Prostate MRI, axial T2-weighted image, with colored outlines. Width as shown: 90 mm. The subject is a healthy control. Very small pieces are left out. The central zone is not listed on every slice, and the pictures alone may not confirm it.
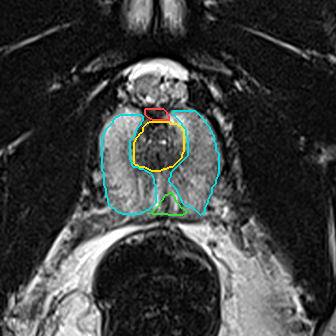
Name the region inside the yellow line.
The transition zone.
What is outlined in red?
The anterior fibromuscular stroma.
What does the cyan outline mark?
The peripheral zone (PZ).
The peripheral zone is hyperintense to the transition zone.